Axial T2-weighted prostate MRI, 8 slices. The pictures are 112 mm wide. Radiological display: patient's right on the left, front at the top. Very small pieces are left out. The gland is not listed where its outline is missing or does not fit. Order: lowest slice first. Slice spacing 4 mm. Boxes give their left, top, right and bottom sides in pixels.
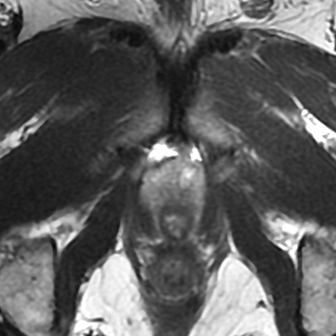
Picture 1, apex. Central gland: box left=154, top=195, right=198, bottom=244.
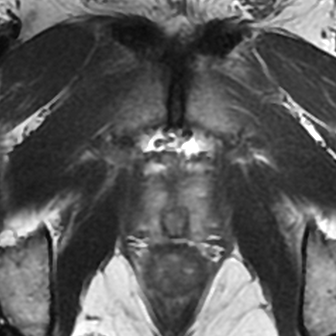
Picture 2, apex. The central gland is at box left=140, top=163, right=209, bottom=240.
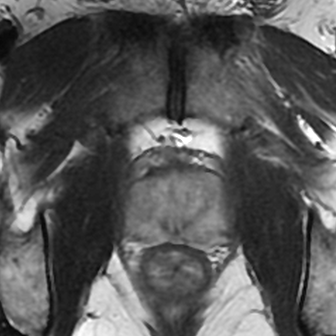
Picture 3, mid-gland. The central gland is at box left=129, top=163, right=222, bottom=239.
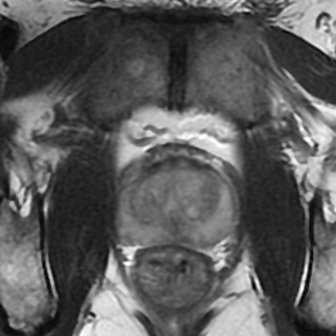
Picture 4, mid-gland. Central gland: box left=126, top=158, right=230, bottom=232.
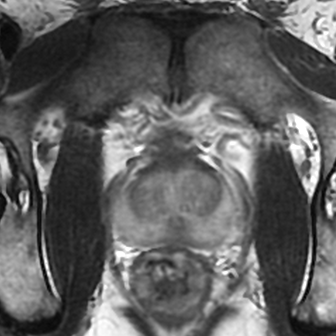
Picture 5, mid-gland. Position of the central gland: box left=127, top=154, right=225, bottom=223.
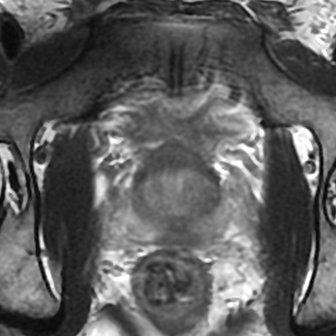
Picture 6, mid-gland. The lesion lies in the right posterior gland, crossing the midline: box left=146, top=213, right=206, bottom=244.
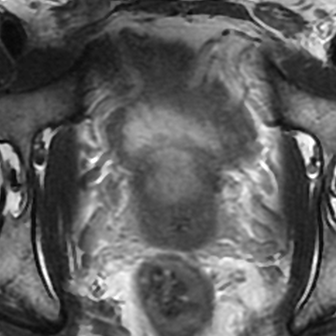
Picture 7, base. Position of the central gland: box left=143, top=146, right=209, bottom=205. The lesion is in the prostate region, across the midline, at box left=153, top=206, right=215, bottom=246.
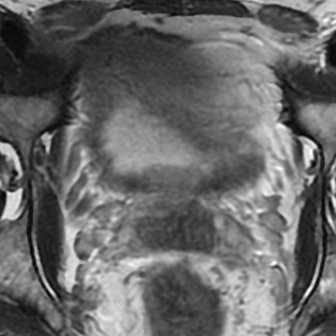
Picture 8. The lesion is in the prostate region, across the midline, at box left=130, top=196, right=217, bottom=263.
{"gland": "42 x 39 x 32 mm (transverse x anteroposterior x craniocaudal), about 31 mL", "lesion": "prostate region, across the midline; pictures 6 to 8, largest on picture 8 (30 x 22 mm), about 3.5 mL", "periprostatic fat": "about 21 mL outlined, 0.7 times the gland's volume"}